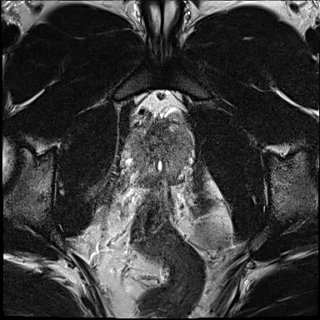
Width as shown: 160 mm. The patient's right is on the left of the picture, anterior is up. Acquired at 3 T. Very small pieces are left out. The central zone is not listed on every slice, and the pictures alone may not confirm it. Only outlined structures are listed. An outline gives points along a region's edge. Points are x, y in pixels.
- Prostate MRI, axial T2-weighted image.
- The peripheral zone lies on both sides: on the right at outline 135,128 148,129 144,151 153,159 153,175 142,185 130,183 121,167 124,139; on the left at outline 173,124 186,129 193,137 192,160 182,178 169,174 165,168 165,158 173,152 176,143 176,139 171,133.
- The transition zone is at outline 158,132 171,133 174,147 167,158 153,159 146,153 145,143 150,134.
- Position of the anterior fibromuscular stroma: outline 155,122 169,122 170,128 164,131 154,131 149,133 150,131 148,128.
- The gland measures 36 mm transverse by 32 mm anteroposterior on this slice.
- The peripheral zone is hyperintense to the transition zone.